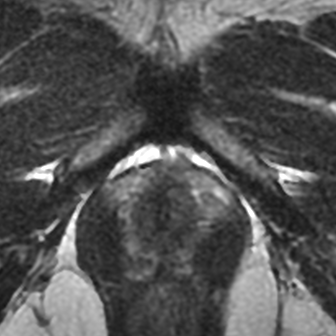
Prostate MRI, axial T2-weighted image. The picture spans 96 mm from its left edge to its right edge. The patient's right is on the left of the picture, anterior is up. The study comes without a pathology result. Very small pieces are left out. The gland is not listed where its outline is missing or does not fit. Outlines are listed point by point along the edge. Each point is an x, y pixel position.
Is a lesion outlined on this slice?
No.
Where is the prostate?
Outline (156, 160) (205, 171) (232, 194) (221, 237) (194, 279) (142, 282) (118, 265) (115, 188).
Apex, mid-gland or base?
Apex.
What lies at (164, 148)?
The periprostatic adipose tissue.
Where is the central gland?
Outline (164, 179) (190, 183) (200, 213) (188, 245) (157, 258) (137, 240) (132, 207) (146, 184).